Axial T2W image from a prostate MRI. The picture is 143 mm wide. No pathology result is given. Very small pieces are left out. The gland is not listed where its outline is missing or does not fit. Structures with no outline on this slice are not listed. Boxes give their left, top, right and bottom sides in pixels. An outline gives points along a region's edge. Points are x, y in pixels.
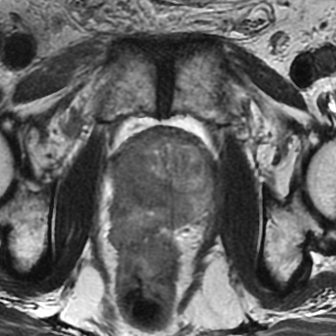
Findings: The slice passes through the prostate at the mid-gland. Position of the prostate: box left=108, top=128, right=215, bottom=250. The central gland is at box left=153, top=140, right=205, bottom=190. Periprostatic adipose tissue: outline (188, 115) (198, 119) (206, 126) (218, 157) (215, 157) (208, 146) (197, 135) (188, 130) (172, 126) (153, 126) (137, 132) (123, 143) (119, 152) (111, 157) (108, 156) (124, 120) (136, 117) (166, 120) (176, 119). It is outlined anterior to the prostate. The lesion is in the right side of the gland, crossing the midline, at box left=112, top=151, right=189, bottom=246. It measures 41 x 33 mm. It occupies about 45% of the gland on this slice. Relative to the tissue around it, it is mildly hypointense. About 20% of the gland's area here is central gland.